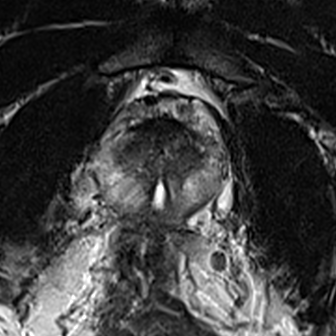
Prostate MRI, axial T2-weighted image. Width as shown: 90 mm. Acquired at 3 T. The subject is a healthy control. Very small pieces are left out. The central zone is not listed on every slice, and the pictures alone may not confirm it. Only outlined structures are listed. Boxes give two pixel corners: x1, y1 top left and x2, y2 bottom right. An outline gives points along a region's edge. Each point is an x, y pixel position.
The peripheral zone lies on both sides: on the right at box x1=98 y1=135 x2=147 y2=215; on the left at outline 194,136 204,138 216,148 221,162 221,183 195,211 179,211 171,185 201,170 205,162 203,149 194,142. Transition zone: box x1=119 y1=132 x2=203 y2=187. Anterior fibromuscular stroma (AFMS): box x1=128 y1=117 x2=193 y2=138. The gland measures 33 mm transverse by 29 mm anteroposterior on this slice. The peripheral zone has higher T2 signal than the transition zone.